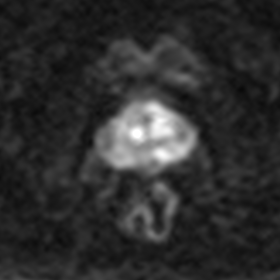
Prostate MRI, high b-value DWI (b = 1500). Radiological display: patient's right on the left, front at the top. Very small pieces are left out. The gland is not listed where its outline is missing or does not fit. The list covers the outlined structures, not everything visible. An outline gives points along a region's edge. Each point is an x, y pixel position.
Findings: The prostate gland is at outline 133,91 165,91 211,115 216,122 215,152 195,169 155,187 107,183 86,158 79,120. No lesion is outlined on this slice.